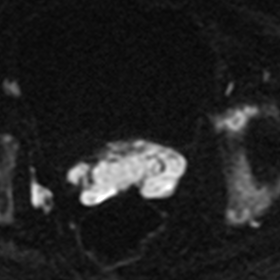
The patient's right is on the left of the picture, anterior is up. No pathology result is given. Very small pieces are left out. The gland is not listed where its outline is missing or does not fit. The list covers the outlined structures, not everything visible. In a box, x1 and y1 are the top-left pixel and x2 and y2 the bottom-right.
- DWI of the prostate at b = 1500 s/mm², axial slice.
- Position of the prostate: box x1=64 y1=133 x2=193 y2=210.
- The lesion lies in the gland on both sides of the midline: box x1=72 y1=141 x2=182 y2=199. It occupies about 65% of the gland on this slice.